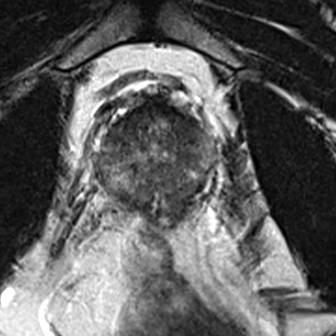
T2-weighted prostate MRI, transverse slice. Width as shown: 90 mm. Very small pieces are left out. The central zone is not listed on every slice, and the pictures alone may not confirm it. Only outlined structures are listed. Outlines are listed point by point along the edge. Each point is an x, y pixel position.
{"peripheral zone (PZ)": "right outline (125, 116) (135, 116) (137, 125) (132, 167) (154, 191) (147, 205) (134, 205) (107, 187) (106, 174) (98, 167) (106, 135); left outline (181, 111) (207, 133) (210, 166) (199, 179) (195, 194) (175, 198) (163, 185) (173, 176) (179, 155) (177, 116)", "transition zone": "outline (148, 110) (173, 114) (179, 133) (178, 159) (161, 185) (147, 183) (132, 164) (138, 119)", "central zone (CZ)": "outline (160, 190) (178, 198) (180, 209) (153, 209) (152, 198)", "anterior fibromuscular stroma (AFMS)": "outline (145, 101) (163, 101) (180, 110) (180, 114) (175, 112) (166, 112) (160, 108) (145, 108) (133, 112)", "gland size": "30 x 29 mm (transverse x anteroposterior)"}